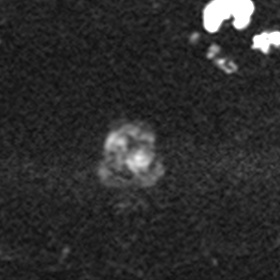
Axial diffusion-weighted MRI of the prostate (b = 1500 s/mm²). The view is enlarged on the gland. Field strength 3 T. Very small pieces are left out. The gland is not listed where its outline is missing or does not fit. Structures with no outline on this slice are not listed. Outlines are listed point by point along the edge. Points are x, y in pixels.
Prostate gland: outline 134,117 148,117 161,129 163,154 170,163 172,179 150,192 111,191 96,174 98,149 109,129 117,121. The lesion (left side of the gland): outline 137,145 150,145 155,152 155,170 151,176 136,178 130,176 124,168 126,150. It is markedly hyperintense to the adjacent prostate tissue.